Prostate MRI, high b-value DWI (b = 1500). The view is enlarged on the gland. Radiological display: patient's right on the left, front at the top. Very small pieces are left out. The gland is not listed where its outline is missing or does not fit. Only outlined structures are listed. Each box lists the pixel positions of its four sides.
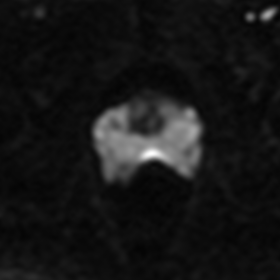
The prostate gland is at box left=81, top=90, right=218, bottom=191. The lesion (gland on both sides of the midline): box left=94, top=102, right=209, bottom=182. It takes up about 60% of the gland's cross-section.